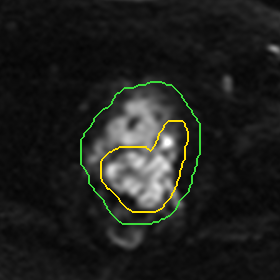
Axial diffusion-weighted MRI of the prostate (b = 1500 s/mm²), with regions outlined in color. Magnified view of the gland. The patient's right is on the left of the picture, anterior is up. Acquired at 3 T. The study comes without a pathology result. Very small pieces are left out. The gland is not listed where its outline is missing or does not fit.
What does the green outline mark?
The prostate.
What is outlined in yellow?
A lesion in the gland on both sides of the midline.
The lesion is hyperintense to the adjacent prostate tissue.